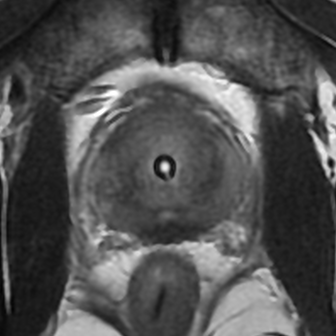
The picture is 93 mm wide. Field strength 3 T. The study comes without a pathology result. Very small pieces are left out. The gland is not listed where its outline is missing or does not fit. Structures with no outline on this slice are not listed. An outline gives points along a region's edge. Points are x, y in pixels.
- Axial T2W image from a prostate MRI.
- Position of the prostate: outline 149,84 186,85 222,104 257,156 258,197 188,245 140,247 110,235 89,222 78,195 75,156 92,114.
- The central gland is at outline 148,96 199,107 228,141 231,167 211,206 156,217 112,177 108,127.
- Position of the periprostatic fat: outline 124,59 208,61 227,71 247,86 259,105 266,159 254,155 239,122 221,105 185,86 150,85 110,103 93,116 71,169 64,171 66,117 73,93 92,71. It lies anterior to and on both sides of the gland. Its area is about 0.3 times that of the gland on this slice.
- The lesion lies in the right posterior gland: outline 101,147 107,151 108,168 114,181 151,211 155,217 151,237 122,234 93,210 87,180 91,165. It measures 28 x 13 mm.